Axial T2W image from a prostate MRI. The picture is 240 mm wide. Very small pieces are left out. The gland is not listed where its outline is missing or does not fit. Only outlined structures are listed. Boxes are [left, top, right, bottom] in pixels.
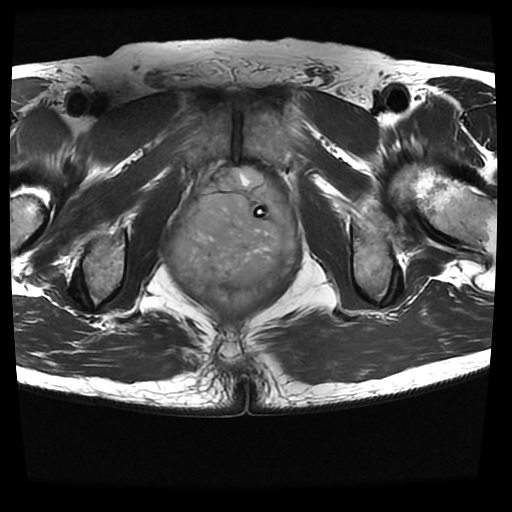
- The prostate is at box [162, 159, 297, 314].
- The lesion is in the gland on both sides of the midline, in 2 parts on this slice, at box [169, 193, 280, 290]; box [215, 165, 264, 191]. It occupies about 60% of the gland on this slice.
- On this slice the prostate is 63 mm wide and 73 mm front to back.